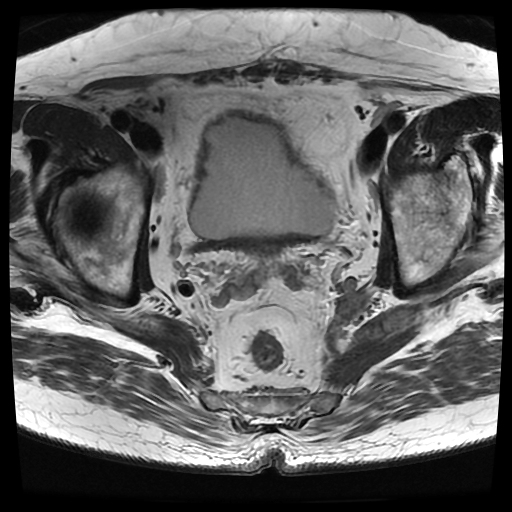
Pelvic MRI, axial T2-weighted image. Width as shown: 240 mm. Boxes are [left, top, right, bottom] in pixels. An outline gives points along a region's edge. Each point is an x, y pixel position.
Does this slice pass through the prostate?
The prostate is not on this slice. The slice is superior to the prostate base.